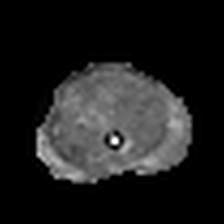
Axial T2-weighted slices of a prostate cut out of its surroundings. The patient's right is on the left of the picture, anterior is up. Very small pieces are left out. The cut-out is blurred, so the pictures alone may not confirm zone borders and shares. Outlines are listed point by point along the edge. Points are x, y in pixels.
Picture 1. Peripheral zone (PZ): outline 159,81 183,99 192,118 192,141 187,156 177,166 154,175 125,171 96,183 73,183 56,179 37,156 37,129 52,108 55,147 66,150 73,161 83,166 120,166 146,153 166,128 166,96 158,87.
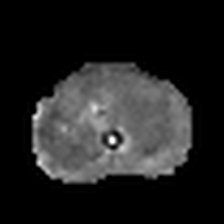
Picture 2. Position of the peripheral zone (PZ): outline 167,82 183,94 192,110 192,145 187,161 173,174 154,179 142,175 109,175 96,183 64,183 50,178 38,166 32,147 32,120 42,98 48,98 50,103 45,121 46,142 60,161 70,166 116,166 147,157 163,149 174,138 175,108.
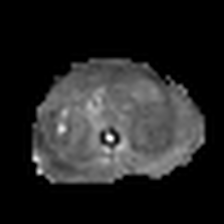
Picture 3. The peripheral zone (PZ) is at outline 172,81 187,90 205,119 204,144 186,166 179,166 160,179 126,175 113,183 51,183 37,173 32,156 34,125 36,137 60,161 70,166 120,166 125,162 155,157 174,134.
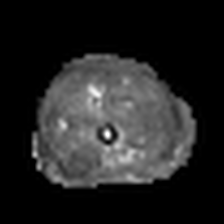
Picture 4. Position of the peripheral zone (PZ): outline 176,98 182,98 191,107 196,121 196,143 187,165 170,178 152,183 104,183 93,188 67,188 51,183 37,169 32,152 34,133 54,151 54,159 73,174 108,162 121,166 159,166 174,147.
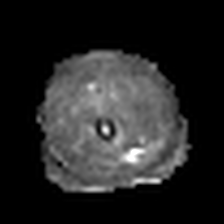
Picture 5. The peripheral zone (PZ) is at outline 186,121 190,146 187,161 177,167 170,178 160,183 143,183 131,188 117,188 112,192 65,192 46,178 45,164 41,159 43,142 61,166 70,167 78,174 87,175 91,179 120,179 125,175 134,174 141,167 150,166 163,157 174,142 175,133.
Summary: The central gland accounts for about 75% of the outlined gland volume. The peripheral zone accounts for about 25% of the outlined gland volume.